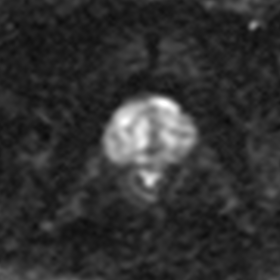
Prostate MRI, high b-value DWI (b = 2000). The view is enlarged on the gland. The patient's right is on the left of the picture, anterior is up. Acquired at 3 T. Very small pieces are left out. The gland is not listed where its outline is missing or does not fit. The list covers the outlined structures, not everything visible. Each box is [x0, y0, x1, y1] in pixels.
- Prostate gland: box [93, 86, 205, 173].
- The lesion lies in the right side of the gland, crossing the midline: box [124, 104, 158, 160]. Relative to the tissue around it, it is hyperintense.